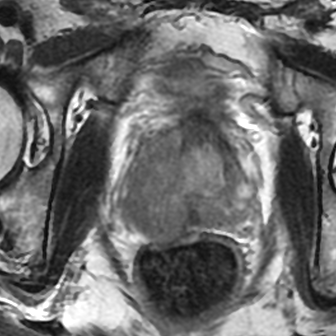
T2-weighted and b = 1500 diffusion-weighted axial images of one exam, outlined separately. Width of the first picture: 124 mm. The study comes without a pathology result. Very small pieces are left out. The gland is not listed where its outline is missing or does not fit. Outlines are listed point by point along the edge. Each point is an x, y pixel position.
T2: lesion at outline 176,107 195,107 208,117 208,140 186,158 181,182 199,195 214,196 222,187 223,160 249,158 260,184 255,233 163,241 118,222 116,198 134,149.
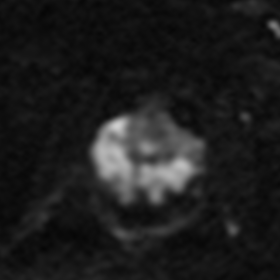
DWI: lesion at outline 111,113 130,118 128,143 143,161 201,158 198,182 173,199 150,205 135,199 108,206 93,172 90,149 97,128.
The lesion outlined on T2 is in the gland on both sides of the midline and measures 55 x 49 mm. The lesion outlined on DWI is in the right side of the gland, crossing the midline.